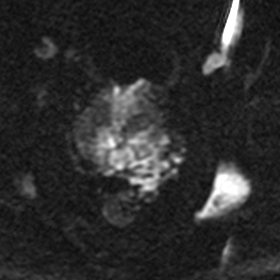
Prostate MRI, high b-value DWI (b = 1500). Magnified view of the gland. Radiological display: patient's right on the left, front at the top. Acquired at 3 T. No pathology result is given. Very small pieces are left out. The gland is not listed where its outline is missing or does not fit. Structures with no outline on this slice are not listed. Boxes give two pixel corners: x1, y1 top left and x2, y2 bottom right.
Prostate gland: box x1=71 y1=87 x2=181 y2=209. The lesion (left side of the gland, crossing the midline): box x1=91 y1=122 x2=170 y2=199. It takes up about 45% of the gland's cross-section. It is markedly hyperintense to the adjacent prostate tissue.